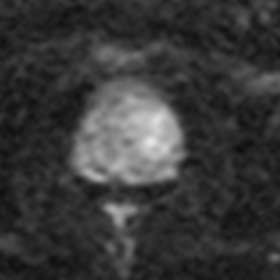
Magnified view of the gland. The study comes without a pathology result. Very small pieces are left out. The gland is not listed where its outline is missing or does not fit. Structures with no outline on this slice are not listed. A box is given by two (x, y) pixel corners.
Findings: DWI of the prostate at b = 1500 s/mm², axial slice. Prostate gland: box (73, 78)-(188, 190). This slice has no outlined lesion.